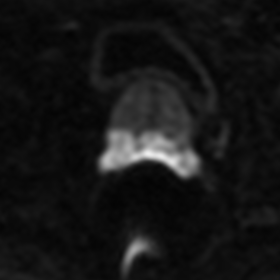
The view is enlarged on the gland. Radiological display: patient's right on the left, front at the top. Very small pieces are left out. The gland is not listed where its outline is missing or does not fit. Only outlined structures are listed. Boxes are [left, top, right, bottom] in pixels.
Axial diffusion-weighted MRI of the prostate (b = 1500 s/mm²). The prostate gland is at box [91, 71, 209, 182]. The lesion lies in the prostate region, across the midline: box [97, 125, 196, 172]. It takes up about 35% of the gland's cross-section. Relative to the tissue around it, it is markedly hyperintense.